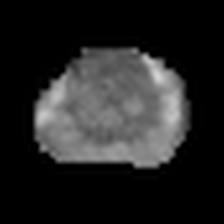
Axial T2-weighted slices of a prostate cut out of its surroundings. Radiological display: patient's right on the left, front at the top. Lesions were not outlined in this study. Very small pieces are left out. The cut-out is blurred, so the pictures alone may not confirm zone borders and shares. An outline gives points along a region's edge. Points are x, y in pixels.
Picture 1. The peripheral zone (PZ) is at outline 146,55 163,59 180,75 191,104 190,130 168,162 155,168 138,168 130,163 61,163 40,150 34,136 35,102 52,80 63,76 71,122 94,141 133,142 142,136 154,123 160,107 159,82 145,62.
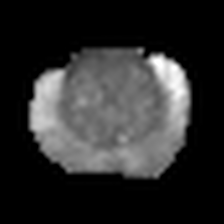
Picture 2. Peripheral zone (PZ): outline 156,53 174,59 191,84 185,145 159,177 68,173 41,152 29,128 29,104 41,74 47,69 65,71 61,97 66,118 79,131 98,142 133,142 165,115 165,91 151,56.
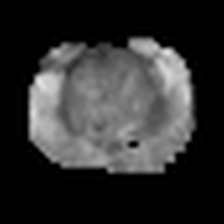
Picture 3. Peripheral zone (PZ): outline 135,37 153,38 162,47 173,48 190,70 196,87 196,129 185,150 161,173 110,173 103,168 65,168 50,161 29,138 29,88 40,60 63,43 85,45 81,56 71,62 60,87 66,123 84,141 134,147 164,118 164,72 129,46 129,39.
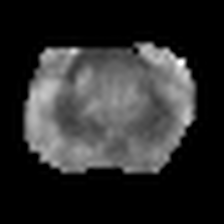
Picture 4. Position of the peripheral zone (PZ): outline 138,43 167,48 184,59 196,82 196,118 170,160 157,173 119,168 63,173 42,162 24,139 24,103 47,48 79,49 55,95 61,123 72,135 87,142 138,142 164,128 169,108 165,80.
About 45% of the outlined gland is central gland.